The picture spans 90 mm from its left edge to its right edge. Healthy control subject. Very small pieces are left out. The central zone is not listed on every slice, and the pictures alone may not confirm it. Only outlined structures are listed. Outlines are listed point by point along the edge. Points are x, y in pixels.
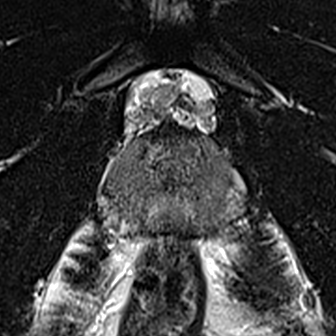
Findings: T2-weighted prostate MRI, transverse slice. The peripheral zone lies on both sides: on the right at outline (137, 136) (153, 144) (146, 157) (146, 174) (154, 190) (166, 198) (150, 220) (130, 212) (114, 190) (120, 159); on the left at outline (204, 135) (213, 139) (227, 155) (230, 206) (219, 225) (200, 232) (187, 206) (189, 193) (202, 183) (206, 160) (206, 150) (200, 143). Position of the transition zone: outline (186, 142) (205, 149) (199, 183) (187, 194) (159, 191) (148, 176) (144, 158) (155, 143) (182, 146). Anterior fibromuscular stroma: outline (158, 126) (189, 128) (197, 132) (200, 138) (183, 145) (169, 145) (145, 135). The gland measures 31 mm transverse by 29 mm anteroposterior on this slice.